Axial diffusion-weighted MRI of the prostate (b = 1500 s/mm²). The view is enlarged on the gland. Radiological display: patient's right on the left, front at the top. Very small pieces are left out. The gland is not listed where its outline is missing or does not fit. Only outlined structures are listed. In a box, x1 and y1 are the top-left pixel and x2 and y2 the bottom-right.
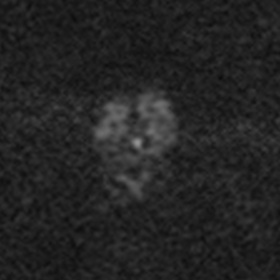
- The prostate gland is at box x1=89 y1=87 x2=181 y2=182.
- The lesion is in the gland on both sides of the midline, in 2 parts on this slice, at box x1=96 y1=102 x2=141 y2=167; box x1=136 y1=97 x2=174 y2=159. It takes up about 55% of the gland's cross-section.